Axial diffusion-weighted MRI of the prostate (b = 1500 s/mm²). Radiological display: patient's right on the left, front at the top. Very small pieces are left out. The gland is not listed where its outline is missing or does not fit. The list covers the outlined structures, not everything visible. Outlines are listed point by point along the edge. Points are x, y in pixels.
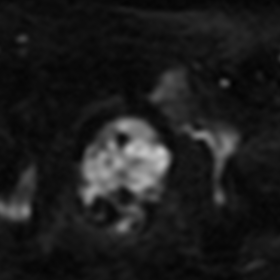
Findings: Prostate gland: outline 117,106 152,113 167,131 185,134 192,148 189,178 160,214 112,207 91,219 74,219 64,206 70,145 76,135 89,131 101,116. The lesion is in the gland on both sides of the midline, at outline 129,134 175,143 180,149 179,173 151,204 103,198 90,210 80,210 73,202 73,188 86,141 108,140 120,146. It takes up about 55% of the gland's cross-section.